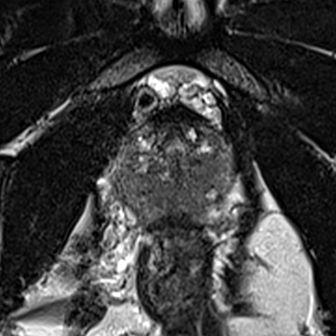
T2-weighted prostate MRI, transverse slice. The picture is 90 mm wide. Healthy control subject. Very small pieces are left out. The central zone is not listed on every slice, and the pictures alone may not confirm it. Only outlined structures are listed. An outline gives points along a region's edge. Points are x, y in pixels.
Position of the peripheral zone: outline 205,128 229,143 230,184 221,204 211,212 192,216 152,219 134,214 117,188 117,171 126,149 140,139 147,160 159,175 168,182 186,182 199,173 208,155 202,134. Position of the anterior fibromuscular stroma (AFMS): outline 171,107 186,108 198,113 202,120 199,122 154,122 151,120 160,111.